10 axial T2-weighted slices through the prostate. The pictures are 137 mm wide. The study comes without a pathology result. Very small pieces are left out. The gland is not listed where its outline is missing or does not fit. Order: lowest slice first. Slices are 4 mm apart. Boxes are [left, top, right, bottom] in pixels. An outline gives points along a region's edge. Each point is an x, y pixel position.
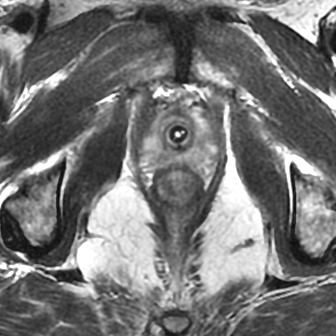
Picture 1, apex. The prostate gland is at box [138, 105, 224, 190].
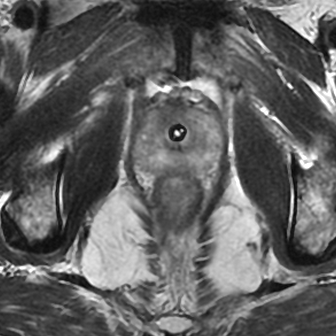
Picture 2, apex. Position of the prostate gland: box [128, 91, 223, 180]. The lesion (anterior gland on both sides of the midline): box [158, 96, 192, 130].
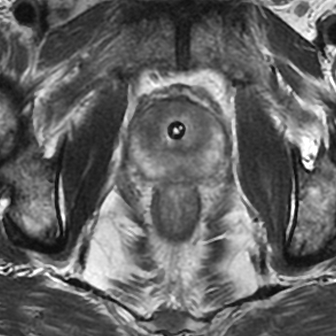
Picture 3, apex. The prostate gland is at box [124, 88, 228, 184]. The lesion (right side of the gland): box [139, 105, 172, 147].
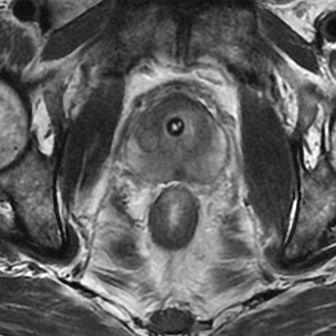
Picture 4, mid-gland. Position of the prostate gland: box [117, 82, 238, 192]. The lesion (right side of the gland, crossing the midline, in 2 parts on this slice): outline 170,93 180,95 181,112 177,117 163,124 162,143 157,154 144,156 139,151 135,140 135,129 140,116 147,108 163,100; box [194, 111, 213, 159].
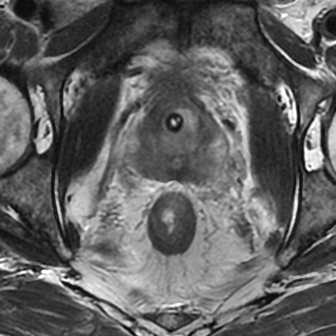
Picture 5, mid-gland. Position of the prostate gland: box [108, 74, 243, 202]. The lesion lies in the right side of the gland, in 2 parts on this slice, not all on that side: box [139, 94, 180, 184]; box [198, 108, 221, 146].
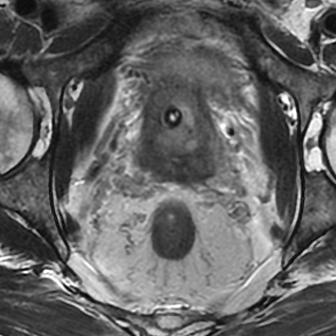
Picture 6, mid-gland. The prostate gland is at box [139, 86, 219, 184]. The lesion is in the posterior peripheral zone on both sides of the midline, at outline 210,141 216,143 216,172 205,180 157,178 152,170 141,162 142,152 146,152 155,160 178,163 199,155.
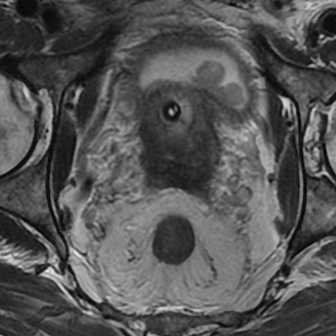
Picture 7, mid-gland. Position of the prostate gland: box [140, 84, 223, 202]. The lesion is in the posterior peripheral zone on both sides of the midline, at box [146, 129, 219, 194].
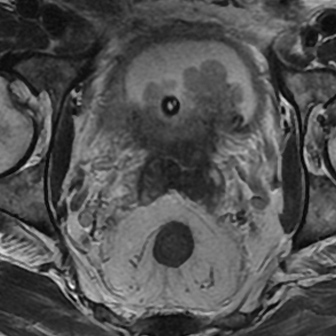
Picture 8. The lesion is in the prostate region, mostly left of the midline, in 2 parts on this slice, at box [134, 57, 247, 155]; box [150, 155, 215, 207].
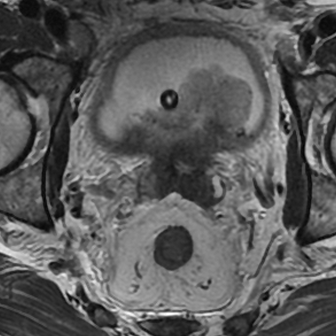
Picture 9. The lesion is in the prostate region, mostly left of the midline, in 2 parts on this slice, at box [131, 69, 251, 157]; box [149, 151, 217, 210].
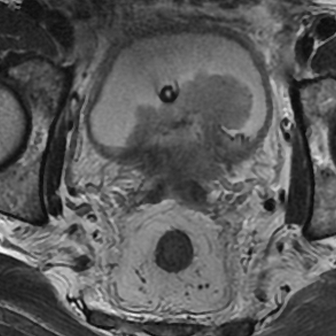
Picture 10. The lesion (prostate region, mostly left of the midline, in 2 parts on this slice): box [141, 112, 249, 177]; box [171, 176, 210, 213].
- The gland measures 55 x 52 x 40 mm (transverse x anteroposterior x craniocaudal), with an outlined volume of about 53 mL.
- The lesion is in the prostate region, across the midline, on pictures 2 to 10, about 23 mL.
- Outlined periprostatic adipose tissue: about 26 mL, or 0.5 times the gland's volume.